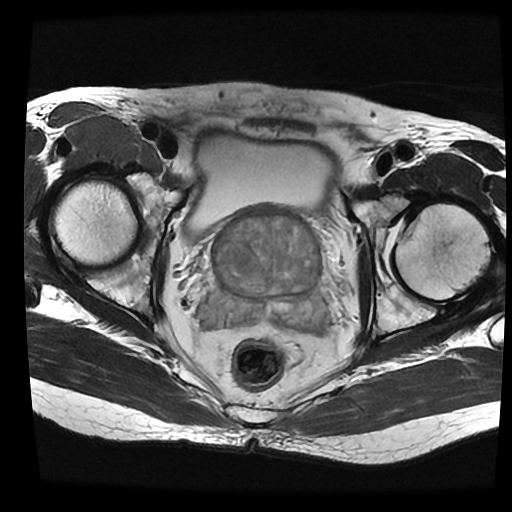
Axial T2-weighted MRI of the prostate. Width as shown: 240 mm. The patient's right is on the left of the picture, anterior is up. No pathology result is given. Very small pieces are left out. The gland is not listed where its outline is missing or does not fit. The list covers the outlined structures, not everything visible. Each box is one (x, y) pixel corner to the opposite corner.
The prostate is at box (214, 206) to (320, 297). The lesion (right posterior gland): box (227, 244) to (258, 279). Size on this slice: 17 x 14 mm. On this slice the prostate is 50 mm wide and 43 mm front to back.